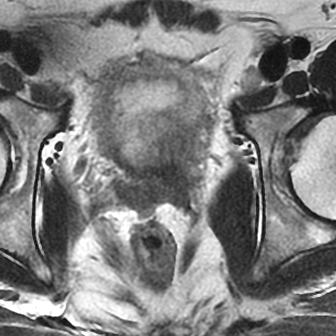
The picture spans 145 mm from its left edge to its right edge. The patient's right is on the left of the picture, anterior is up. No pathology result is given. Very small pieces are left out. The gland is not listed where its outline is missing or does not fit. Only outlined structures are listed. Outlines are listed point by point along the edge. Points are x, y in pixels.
{"study": "Axial T2W image from a prostate MRI", "lesion": "prostate region, across the midline; outline 157,159 175,161 192,181 191,215 166,209 136,223 131,211 118,205 110,185 117,176 131,179 142,163; 37 x 26 mm"}